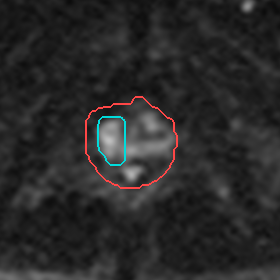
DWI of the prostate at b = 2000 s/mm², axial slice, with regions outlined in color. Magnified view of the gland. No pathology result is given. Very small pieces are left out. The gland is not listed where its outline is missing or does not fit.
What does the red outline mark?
The prostate.
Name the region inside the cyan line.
A lesion in the right side of the gland.